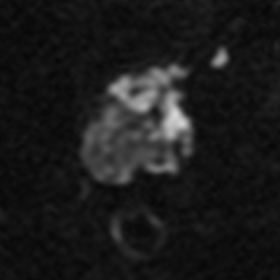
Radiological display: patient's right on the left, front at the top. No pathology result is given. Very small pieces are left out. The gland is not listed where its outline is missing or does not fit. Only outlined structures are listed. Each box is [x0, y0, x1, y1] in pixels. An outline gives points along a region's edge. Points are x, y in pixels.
- Prostate MRI, high b-value DWI (b = 2000).
- Position of the prostate: box [71, 56, 208, 196].
- The lesion is in the left side of the gland, crossing the midline, at outline 132,69 159,75 168,87 182,86 179,95 192,119 192,139 181,157 174,157 154,134 152,107 115,110 109,105 106,79. It occupies about 25% of the gland on this slice. Relative to the tissue around it, it is markedly hyperintense.